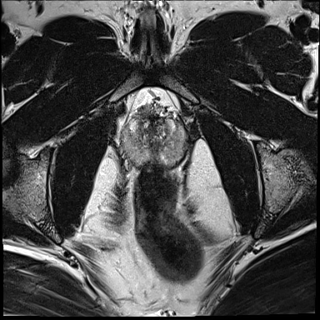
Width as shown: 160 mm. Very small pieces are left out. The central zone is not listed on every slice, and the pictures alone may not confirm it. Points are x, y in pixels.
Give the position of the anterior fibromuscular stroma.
(151, 118).
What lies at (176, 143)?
The peripheral zone.
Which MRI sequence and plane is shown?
T2-weighted prostate MRI, transverse slice.
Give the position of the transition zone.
(153, 133).